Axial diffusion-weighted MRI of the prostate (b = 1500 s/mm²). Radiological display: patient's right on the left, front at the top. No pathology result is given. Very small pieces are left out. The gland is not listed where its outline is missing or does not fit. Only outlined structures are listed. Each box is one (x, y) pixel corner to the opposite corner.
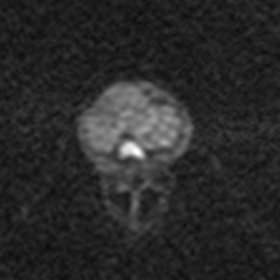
{"prostate gland": "box (71, 77) to (199, 182)", "lesion": "anterior gland on both sides of the midline; box (79, 82) to (186, 134); about 40% of the gland's cross-section; hyperintense to the adjacent tissue"}